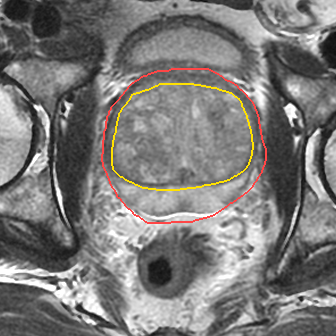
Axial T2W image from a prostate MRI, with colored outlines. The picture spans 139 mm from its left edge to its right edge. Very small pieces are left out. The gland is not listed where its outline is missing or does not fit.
Yellow: the central gland. The red line outlines the prostate.
This slice is at the mid-gland. The gland measures 67 mm transverse by 62 mm anteroposterior on this slice. About 65% of the gland's area here is central gland.